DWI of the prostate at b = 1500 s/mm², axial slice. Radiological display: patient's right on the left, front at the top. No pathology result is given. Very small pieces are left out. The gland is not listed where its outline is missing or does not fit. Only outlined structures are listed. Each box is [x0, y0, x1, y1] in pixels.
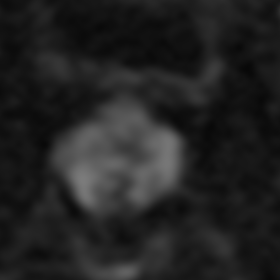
Position of the prostate gland: box [54, 88, 189, 223]. The lesion lies in the right posterior gland: box [86, 158, 129, 201].